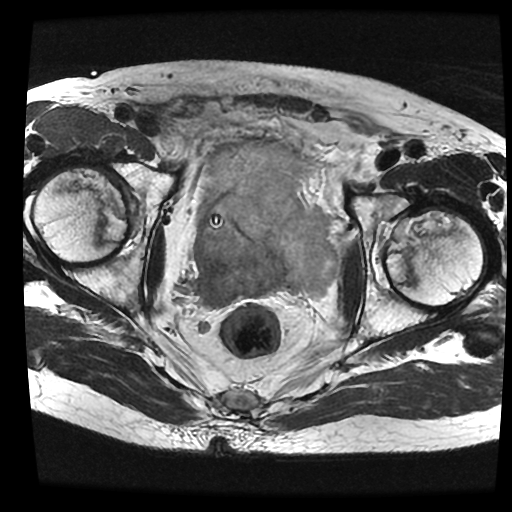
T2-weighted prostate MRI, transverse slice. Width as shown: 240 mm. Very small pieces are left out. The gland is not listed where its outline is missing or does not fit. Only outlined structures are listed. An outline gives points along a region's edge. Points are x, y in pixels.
The prostate is at outline 262,134 283,136 315,160 318,177 309,195 335,212 344,273 333,299 323,307 282,298 206,315 194,309 187,298 193,268 188,231 207,197 203,153 222,139. The periprostatic adipose tissue appears in 2 pieces: outline 207,140 213,141 204,154 208,198 196,213 189,232 189,251 194,263 188,282 191,309 178,314 166,329 156,331 153,311 165,225 180,192 184,164 194,146; outline 323,166 334,167 339,172 345,188 344,211 355,221 362,238 360,288 352,326 345,336 335,332 323,313 323,307 337,290 344,268 335,213 324,200 310,192. It lies on both sides of the gland. The lesion is in the gland on both sides of the midline, in 2 parts on this slice, at outline 253,243 265,244 284,258 283,284 269,296 239,300 222,309 199,306 190,285 201,269 211,261 237,263; outline 264,137 278,139 312,164 314,173 301,190 302,197 325,207 332,216 339,271 324,301 286,291 289,264 267,240 270,229 262,211 252,201 224,192 211,179 209,156 216,147. It takes up about 65% of the gland's cross-section. The gland measures 73 mm transverse by 84 mm anteroposterior on this slice.